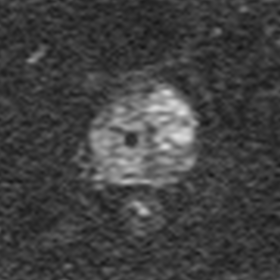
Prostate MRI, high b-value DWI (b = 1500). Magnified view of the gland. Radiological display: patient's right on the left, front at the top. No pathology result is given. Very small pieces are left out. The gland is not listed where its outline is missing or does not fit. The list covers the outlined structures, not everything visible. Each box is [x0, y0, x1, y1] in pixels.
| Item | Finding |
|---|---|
| Prostate gland | box [82, 71, 209, 196] |
| Lesion | left side of the gland; box [138, 84, 203, 152]; about 25% of the gland's cross-section; hyperintense to the adjacent tissue |